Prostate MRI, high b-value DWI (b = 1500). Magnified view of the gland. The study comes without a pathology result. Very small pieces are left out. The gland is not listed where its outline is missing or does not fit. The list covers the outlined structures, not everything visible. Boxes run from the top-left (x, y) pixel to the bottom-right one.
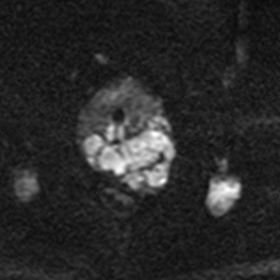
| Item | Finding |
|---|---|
| Prostate gland | box (71, 69) to (186, 200) |
| Lesion | posterior gland on both sides of the midline; box (80, 114) to (177, 193); about 45% of the gland's cross-section; markedly hyperintense to the adjacent tissue |